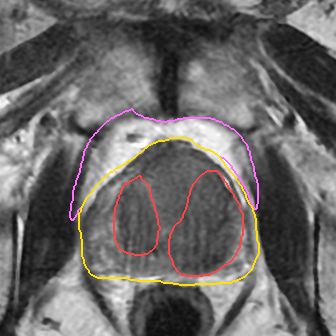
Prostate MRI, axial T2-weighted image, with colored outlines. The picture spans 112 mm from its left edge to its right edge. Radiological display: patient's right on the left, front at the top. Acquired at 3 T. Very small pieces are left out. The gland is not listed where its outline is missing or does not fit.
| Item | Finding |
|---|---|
| Magenta | periprostatic adipose tissue |
| Yellow | prostate gland |
| Red | a lesion in the left side of the gland and a lesion in the right side of the gland |
This slice is at the mid-gland. The gland measures 59 mm transverse by 48 mm anteroposterior on this slice.